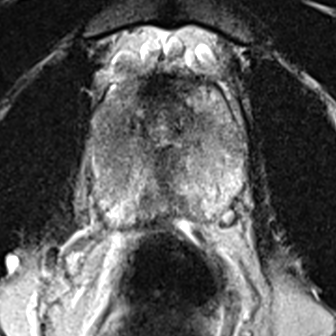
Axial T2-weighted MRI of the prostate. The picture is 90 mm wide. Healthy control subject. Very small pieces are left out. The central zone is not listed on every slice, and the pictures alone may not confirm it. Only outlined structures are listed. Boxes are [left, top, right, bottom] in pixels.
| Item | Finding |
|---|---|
| Peripheral zone | right box [89, 83, 160, 227]; left box [171, 83, 244, 217] |
| Transition zone | box [132, 96, 201, 154] |
| Anterior fibromuscular stroma (AFMS) | box [143, 77, 194, 98] |
| Transition zone share | about 15% of the gland's area |
| Peripheral zone signal | hyperintense to the transition zone |